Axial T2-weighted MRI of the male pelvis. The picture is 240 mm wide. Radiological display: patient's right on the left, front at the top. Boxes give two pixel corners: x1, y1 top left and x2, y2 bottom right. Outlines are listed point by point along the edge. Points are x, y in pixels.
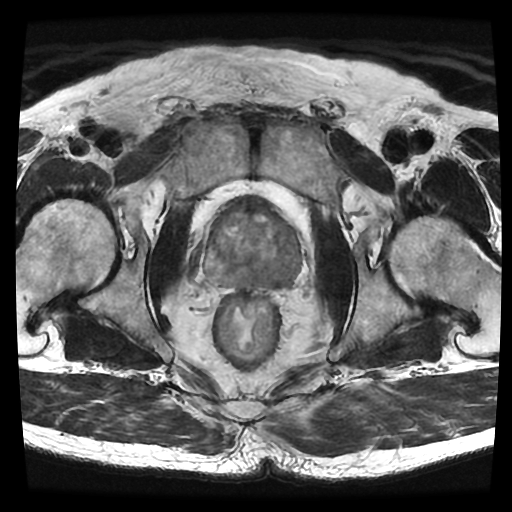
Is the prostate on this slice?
Yes.
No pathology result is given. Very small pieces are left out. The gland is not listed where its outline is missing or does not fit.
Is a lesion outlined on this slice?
Yes, one.
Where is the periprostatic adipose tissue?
(295, 209).
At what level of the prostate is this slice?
Mid-gland.
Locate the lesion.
(281, 269).
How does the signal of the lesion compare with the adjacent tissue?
Mildly hypointense.
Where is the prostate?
(250, 246).
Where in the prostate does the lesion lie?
In the left posterior gland, crossing the midline.